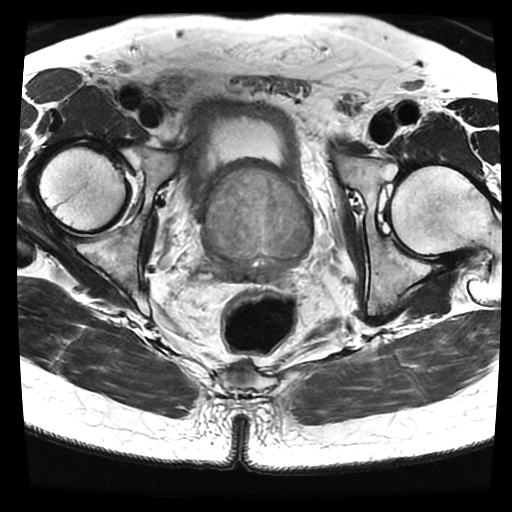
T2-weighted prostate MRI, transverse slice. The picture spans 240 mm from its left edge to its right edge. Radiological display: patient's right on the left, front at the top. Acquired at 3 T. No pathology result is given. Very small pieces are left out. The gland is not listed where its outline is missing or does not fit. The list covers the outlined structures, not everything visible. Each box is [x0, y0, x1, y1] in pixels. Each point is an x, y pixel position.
- Position of the prostate: box [195, 158, 325, 280].
- The central gland is at (254, 209).
- This slice has no outlined lesion.
- The gland measures 61 mm transverse by 57 mm anteroposterior on this slice.